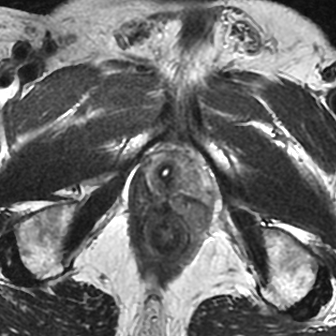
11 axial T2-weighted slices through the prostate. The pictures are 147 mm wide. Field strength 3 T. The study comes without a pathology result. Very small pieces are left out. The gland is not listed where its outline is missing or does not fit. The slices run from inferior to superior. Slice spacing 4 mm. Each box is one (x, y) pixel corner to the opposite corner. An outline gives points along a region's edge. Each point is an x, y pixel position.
Picture 1, apex. Prostate: box (135, 144) to (224, 239). Lesion 1 lies in the left posterior gland, crossing the midline: box (172, 191) to (212, 235).
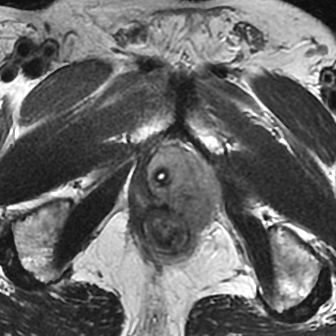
Picture 2, apex. Prostate: box (136, 139) to (227, 237). Lesion 1 lies in the left posterior gland: box (175, 180) to (210, 234).
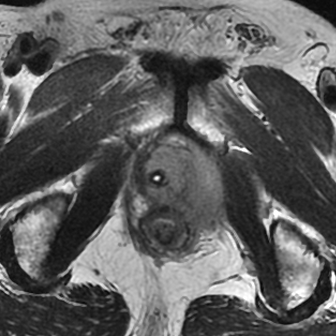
Picture 3, apex. Position of the prostate: box (132, 129) to (229, 238). Lesion 1 (left side of the gland): box (176, 142) to (223, 232).
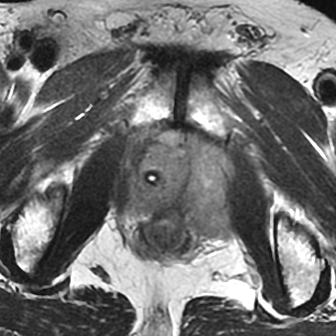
Picture 4, mid-gland. Prostate: box (113, 128) to (241, 245). Lesion 1 lies in the left side of the gland: box (167, 134) to (236, 241).
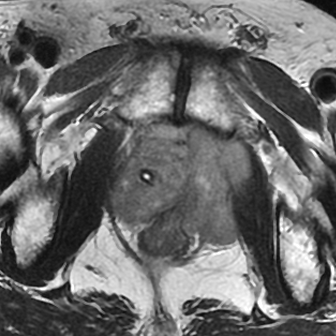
Picture 5, mid-gland. Prostate: box (104, 119) to (260, 248). Lesion 1 (left side of the gland): box (180, 124) to (254, 243).
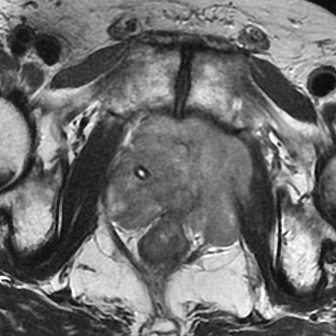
Picture 6, mid-gland. Prostate: box (103, 112) to (258, 252). Lesion 1 lies in the left side of the gland, crossing the midline: outline 149,115 205,119 224,129 248,152 254,182 248,195 236,205 238,233 229,245 209,247 205,244 203,221 197,211 179,214 162,207 164,196 175,188 185,186 194,193 200,179 196,170 174,151 140,152 134,148 134,133.
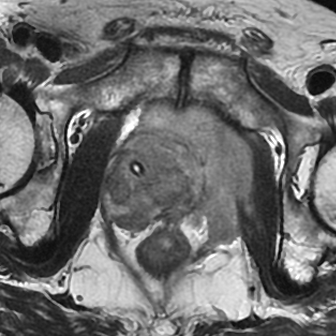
Picture 7, mid-gland. Position of the prostate: box (100, 96) to (262, 260). Lesion 1 (left side of the gland, crossing the midline, in 3 parts on this slice): box (116, 209) to (148, 231); outline 162,99 180,107 207,105 228,121 255,160 254,195 239,238 208,254 199,253 206,222 190,155 175,138 144,130 139,123 143,109; box (147, 170) to (195, 220). Lesion 2 lies in the right posterior gland: box (106, 172) to (130, 203).
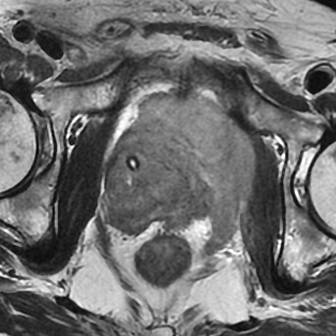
Picture 8, mid-gland. Prostate: box (100, 84) to (258, 257). Lesion 1 is in the left side of the gland, crossing the midline, at outline 164,90 208,97 252,144 255,179 248,202 235,234 215,252 204,249 207,219 175,231 162,230 159,223 136,236 121,234 105,221 114,204 148,210 184,201 199,182 203,168 191,145 142,121 144,101.
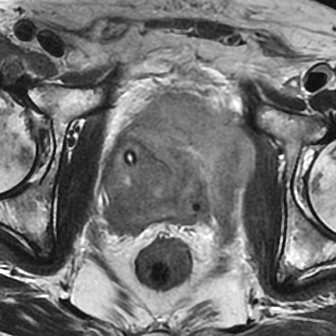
Picture 9. Prostate: box (95, 87) to (264, 251). Lesion 1 lies in the left side of the gland, crossing the midline: outline 168,92 194,94 219,106 234,115 255,142 255,167 235,207 235,236 224,248 212,246 213,233 200,224 160,227 129,244 118,243 105,229 106,206 167,197 192,173 189,156 176,140 134,120 141,105.
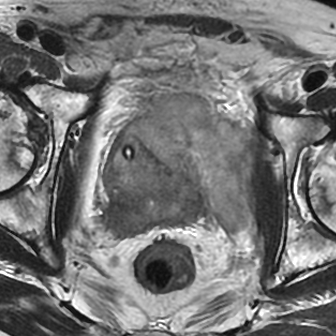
Picture 10. The prostate is at box (99, 87) to (266, 244). Lesion 1 is in the left side of the gland, crossing the midline, at outline 176,89 204,93 226,116 247,115 256,124 259,198 253,234 227,236 212,202 209,215 188,229 155,229 131,240 108,232 109,201 149,196 175,174 210,195 182,131 149,111 155,95.
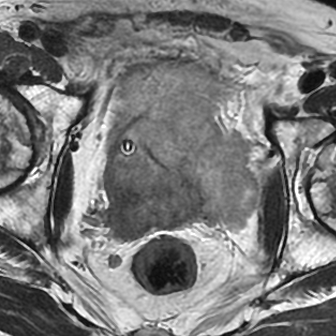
Picture 11. Prostate: box (98, 54) to (265, 247). Lesion 1 is in the gland on both sides of the midline, at box (101, 57) to (259, 242).
Largest cross-section on picture 11: 73 x 84 mm (transverse x anteroposterior). Lesion 1 is in the left side of the gland, crossing the midline, on pictures 1 to 11, largest on picture 11 (88 x 68 mm), about 67 mL. Lesion 2 is in the right posterior gland, mid-gland, on picture 7 (14 x 9 mm), about 0.4 mL; mildly hypointense to the adjacent tissue. The outlined periprostatic adipose tissue has a volume of about 19 mL, 0.1 times that of the gland.